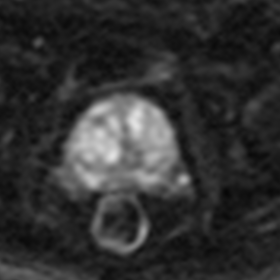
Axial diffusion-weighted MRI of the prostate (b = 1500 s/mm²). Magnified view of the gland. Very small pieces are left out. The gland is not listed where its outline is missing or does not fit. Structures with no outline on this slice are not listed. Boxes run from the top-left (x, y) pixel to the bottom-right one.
Findings: The prostate gland is at box (57, 86) to (194, 201). This slice has no outlined lesion.